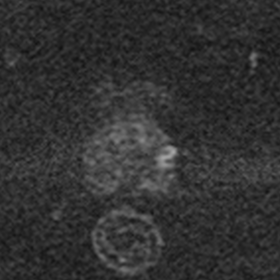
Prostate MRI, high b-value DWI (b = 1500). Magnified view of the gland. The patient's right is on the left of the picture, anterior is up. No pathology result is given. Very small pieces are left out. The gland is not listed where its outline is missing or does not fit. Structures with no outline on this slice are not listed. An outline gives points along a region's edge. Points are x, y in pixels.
Findings: Position of the prostate: outline 109,108 141,110 153,116 177,144 179,169 169,187 159,193 131,191 109,197 89,193 81,181 81,142 92,125. The lesion is in the left posterior gland, at outline 165,142 169,142 175,148 175,165 171,177 159,187 148,187 148,175 152,168 152,155. It is hyperintense to the adjacent prostate tissue.